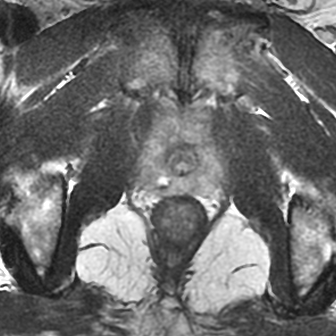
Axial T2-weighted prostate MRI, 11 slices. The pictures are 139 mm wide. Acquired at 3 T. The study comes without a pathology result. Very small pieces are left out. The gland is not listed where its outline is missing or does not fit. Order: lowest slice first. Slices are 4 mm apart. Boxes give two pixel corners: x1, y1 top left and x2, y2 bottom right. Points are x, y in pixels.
Picture 1, apex. The prostate is at box x1=140 y1=109 x2=224 y2=195.
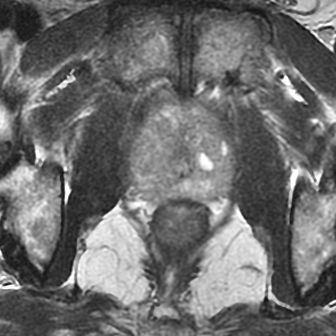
Picture 2, apex. Position of the prostate: box x1=131 y1=101 x2=234 y2=202.
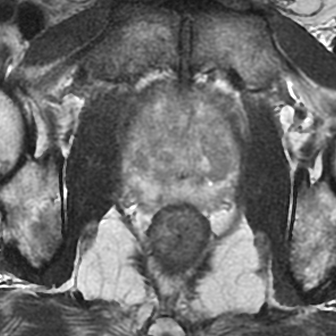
Picture 3, apex. Position of the central gland: (171, 137). Lesion 1 is in the left central gland, at (219, 156).
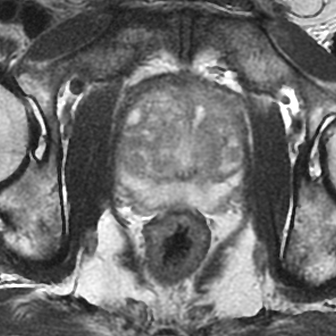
Picture 4, mid-gland. The central gland is at (179, 131). Lesion 1 lies in the left central gland: (207, 152). Lesion 2 is in the right central gland, at (150, 146).
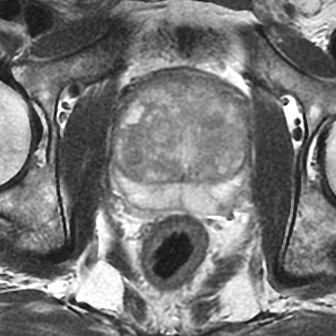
Picture 5, mid-gland. Central gland: (178, 128). Lesion 1 is in the left central gland, at (216, 136). Lesion 2 (right central gland): (136, 140).
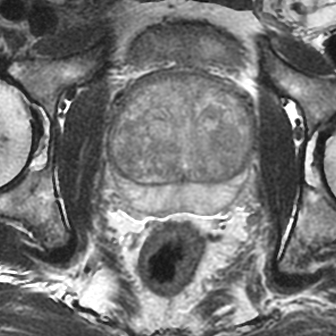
Picture 6, mid-gland. Central gland: (173, 132).
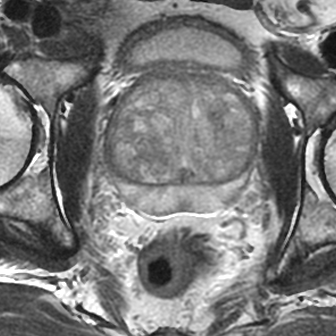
Picture 7, mid-gland. The central gland is at (173, 136).
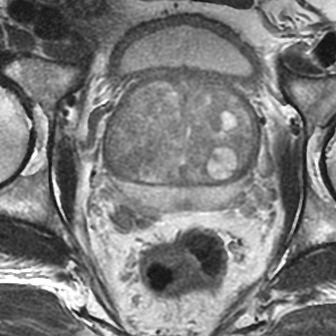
Picture 8, mid-gland. Central gland: (170, 130).
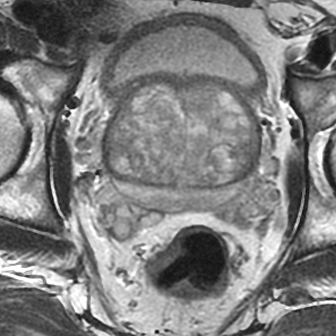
Picture 9, base. Position of the central gland: (203, 136).
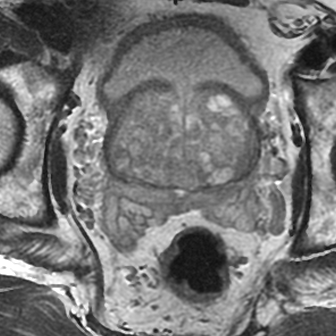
Picture 10, base. Position of the central gland: (206, 138).
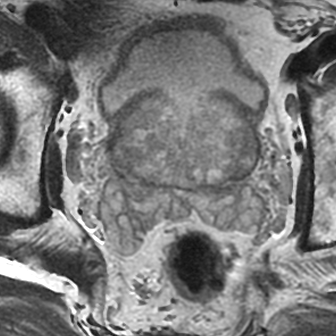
Picture 11, base. Position of the central gland: (153, 139).
Prostate: 66 mm transverse, 64 mm anteroposterior, 44 mm craniocaudal; outlined volume about 122 mL. Lesion 1: left central gland, apex to mid-gland, outlined on pictures 3 to 5, about 3.0 mL. Lesion 2 is in the right central gland, mid-gland, on pictures 4 to 5, largest on picture 4 (27 x 24 mm), about 2.6 mL. Outlined periprostatic adipose tissue: about 10 mL, or 0.1 times the gland's volume.